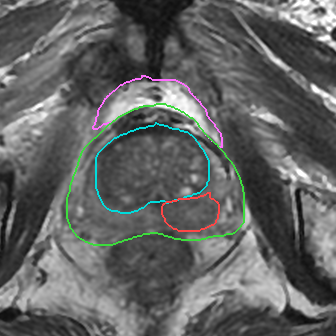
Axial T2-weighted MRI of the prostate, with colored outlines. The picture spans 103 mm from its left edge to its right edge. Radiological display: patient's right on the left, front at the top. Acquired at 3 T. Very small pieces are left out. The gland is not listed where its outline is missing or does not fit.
The cyan line outlines the central gland. Outlined in magenta: the periprostatic fat. Green: the prostate. The red line outlines a lesion in the left posterior peripheral zone.
This slice is at the mid-gland. About 45% of the gland's area here is central gland.